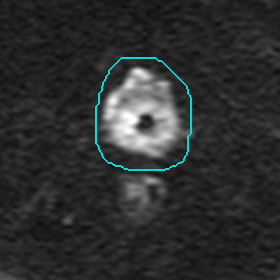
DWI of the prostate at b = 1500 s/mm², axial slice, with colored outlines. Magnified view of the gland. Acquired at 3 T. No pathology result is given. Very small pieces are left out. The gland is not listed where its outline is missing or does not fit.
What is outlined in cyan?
The prostate.